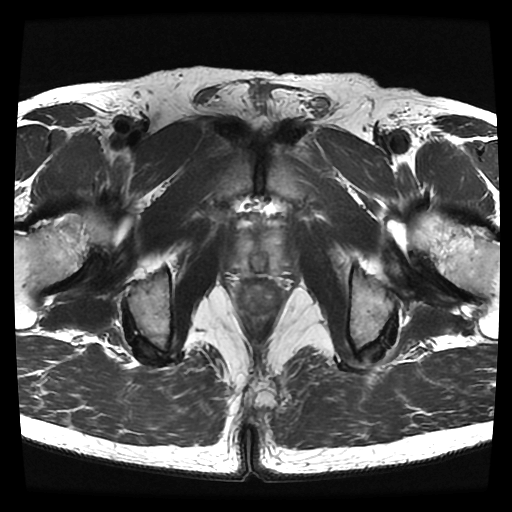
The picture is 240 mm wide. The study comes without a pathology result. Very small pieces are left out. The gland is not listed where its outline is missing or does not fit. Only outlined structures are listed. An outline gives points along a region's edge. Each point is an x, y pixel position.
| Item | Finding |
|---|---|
| Study | Axial T2W image from a prostate MRI |
| Prostate gland | outline (241, 209) (263, 215) (281, 209) (289, 215) (296, 238) (295, 268) (288, 280) (244, 282) (225, 272) (230, 221) |
| Central gland | outline (255, 219) (270, 219) (283, 230) (283, 263) (266, 276) (243, 273) (233, 253) (234, 233) |
| Periprostatic adipose tissue | outline (249, 191) (264, 191) (284, 196) (292, 202) (294, 211) (277, 210) (267, 216) (254, 210) (232, 212) (232, 202); anterior to the gland; 11 mm thick in the anterior midline |
| Lesion | none outlined |
| Gland size | 33 x 33 mm (transverse x anteroposterior) |